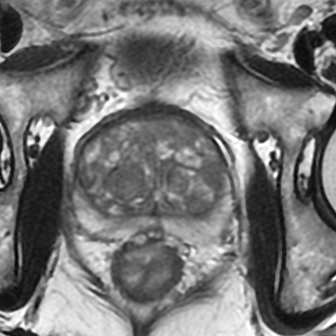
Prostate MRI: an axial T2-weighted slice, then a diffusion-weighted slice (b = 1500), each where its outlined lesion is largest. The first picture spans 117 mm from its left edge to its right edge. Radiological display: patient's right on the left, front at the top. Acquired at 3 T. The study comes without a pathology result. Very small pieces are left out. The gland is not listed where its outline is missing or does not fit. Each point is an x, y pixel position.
T2: lesion at (170, 133).
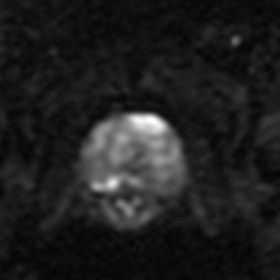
DWI: lesion at (144, 131).
The lesion outlined on T2 is in the left anterior central gland and measures 18 x 10 mm. The lesion outlined on DWI is in the left anterior gland, crossing the midline. It is markedly hyperintense on DWI.